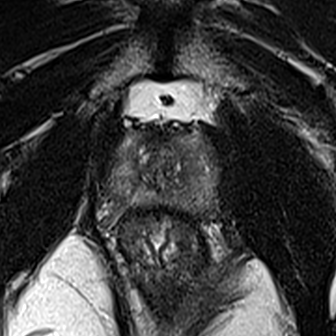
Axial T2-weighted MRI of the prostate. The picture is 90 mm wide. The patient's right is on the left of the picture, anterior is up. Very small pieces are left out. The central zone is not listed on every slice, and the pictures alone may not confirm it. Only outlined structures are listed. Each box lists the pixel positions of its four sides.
Peripheral zone: right part box left=114, top=130, right=153, bottom=204; left part box left=175, top=130, right=216, bottom=212. The transition zone (TZ) is at box left=134, top=143, right=187, bottom=189. The anterior fibromuscular stroma (AFMS) is at box left=144, top=128, right=175, bottom=139. The transition zone makes up about 30% of the gland's cross-section.